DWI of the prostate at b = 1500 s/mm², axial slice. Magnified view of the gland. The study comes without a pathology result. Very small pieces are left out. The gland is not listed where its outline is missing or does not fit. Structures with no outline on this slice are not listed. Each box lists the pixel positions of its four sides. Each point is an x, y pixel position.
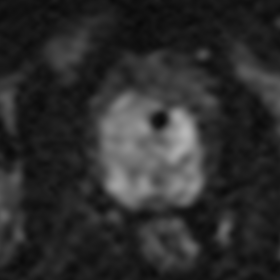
Findings: Prostate: box left=90, top=79, right=222, bottom=215. The lesion lies in the left side of the gland: (182, 140). Relative to the tissue around it, it is hyperintense.